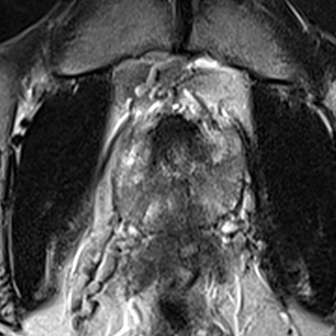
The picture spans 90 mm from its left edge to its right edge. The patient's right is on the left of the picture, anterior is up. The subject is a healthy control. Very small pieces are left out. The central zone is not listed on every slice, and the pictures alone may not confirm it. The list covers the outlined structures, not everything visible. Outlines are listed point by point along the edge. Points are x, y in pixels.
- Prostate MRI, axial T2-weighted image.
- Peripheral zone (PZ): outline (203, 120) (212, 120) (232, 133) (245, 151) (245, 178) (237, 204) (224, 214) (211, 214) (204, 208) (179, 208) (161, 217) (153, 229) (128, 221) (114, 205) (114, 177) (135, 139) (140, 133) (150, 136) (150, 171) (159, 180) (192, 186) (211, 168) (211, 148) (202, 131).
- Transition zone: outline (167, 130) (199, 132) (212, 148) (208, 173) (191, 187) (166, 185) (149, 169) (152, 145).
- Position of the anterior fibromuscular stroma: outline (171, 120) (188, 120) (199, 131) (168, 130) (154, 139) (157, 127).
- The peripheral zone has higher T2 signal than the transition zone.